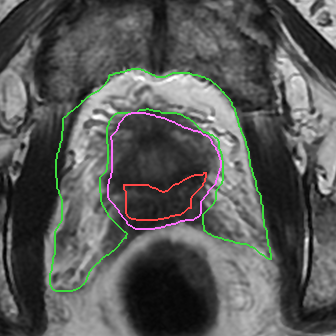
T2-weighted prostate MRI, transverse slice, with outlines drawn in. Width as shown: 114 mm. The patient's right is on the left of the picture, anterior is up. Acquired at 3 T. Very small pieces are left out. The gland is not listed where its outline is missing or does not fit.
Outlines: Green: the periprostatic fat. Magenta: the prostate. Outlined in red: a lesion in the prostate region, across the midline.